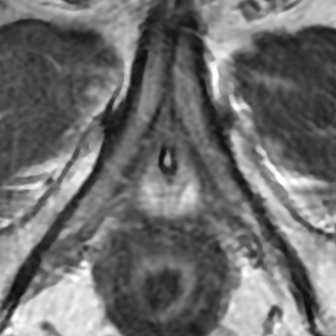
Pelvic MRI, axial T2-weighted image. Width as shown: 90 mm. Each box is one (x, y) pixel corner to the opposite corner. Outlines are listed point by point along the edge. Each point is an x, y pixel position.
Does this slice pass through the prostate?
This slice does not pass through the prostate. The slice lies below the apex of the gland.